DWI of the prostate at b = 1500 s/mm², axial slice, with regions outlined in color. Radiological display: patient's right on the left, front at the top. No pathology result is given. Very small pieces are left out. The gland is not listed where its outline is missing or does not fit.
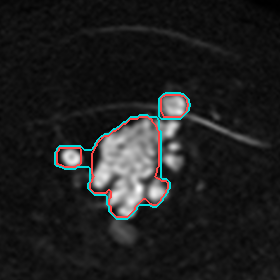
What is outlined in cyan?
The prostate.
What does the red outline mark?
A lesion in the gland on both sides of the midline, in 2 parts on this slice and a lesion in the right side of the gland.